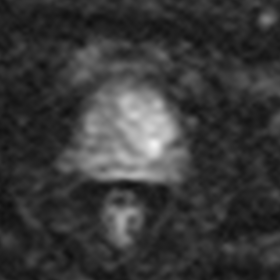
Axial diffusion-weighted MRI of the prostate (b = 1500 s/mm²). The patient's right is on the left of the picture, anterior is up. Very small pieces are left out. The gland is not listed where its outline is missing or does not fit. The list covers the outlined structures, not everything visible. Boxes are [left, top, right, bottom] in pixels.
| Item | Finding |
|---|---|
| Prostate | box [58, 75, 198, 193] |
| Lesion | none outlined |